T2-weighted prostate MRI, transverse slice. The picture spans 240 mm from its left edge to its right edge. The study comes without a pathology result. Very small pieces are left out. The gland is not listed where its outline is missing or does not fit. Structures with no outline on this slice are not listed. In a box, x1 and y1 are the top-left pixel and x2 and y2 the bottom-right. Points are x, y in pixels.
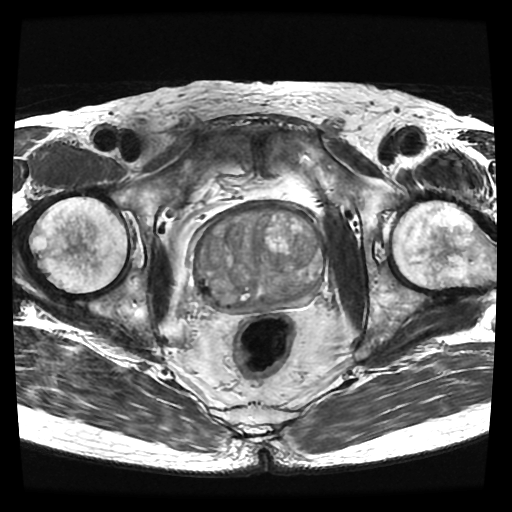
- Position of the prostate gland: box x1=199 y1=207 x2=322 y2=308.
- Position of the central gland: (269, 255).
- Periprostatic fat: (225, 184). It lies anterior to the gland, on both sides of the midline, more on the right. Anterior midline fat thickness: 11 mm.
- No lesion is outlined on this slice.
- On this slice the prostate is 58 mm wide and 47 mm front to back.